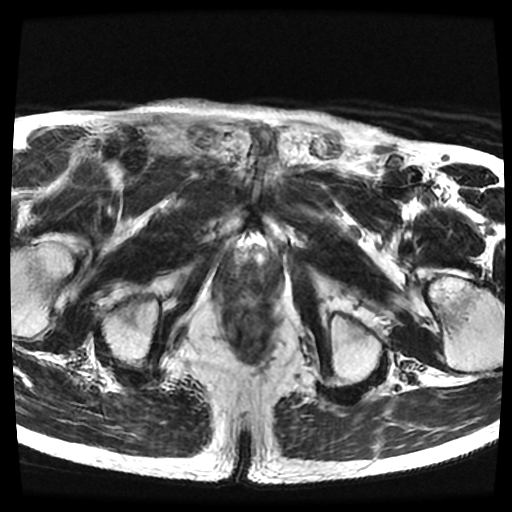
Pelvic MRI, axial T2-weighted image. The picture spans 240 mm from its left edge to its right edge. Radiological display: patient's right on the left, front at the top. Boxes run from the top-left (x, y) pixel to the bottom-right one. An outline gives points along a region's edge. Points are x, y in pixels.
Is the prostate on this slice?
This slice does not pass through the prostate. The slice lies below the apex of the gland.